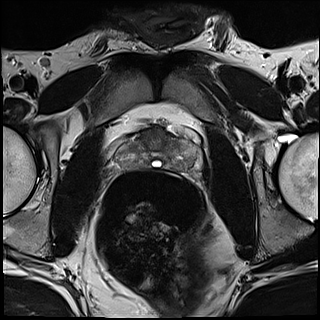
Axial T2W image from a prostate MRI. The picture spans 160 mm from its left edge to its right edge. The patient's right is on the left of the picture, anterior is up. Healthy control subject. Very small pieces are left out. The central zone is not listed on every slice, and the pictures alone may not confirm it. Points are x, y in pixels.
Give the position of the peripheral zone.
(128, 156); (188, 156).
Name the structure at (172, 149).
The central zone (CZ).
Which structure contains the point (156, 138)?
The transition zone (TZ).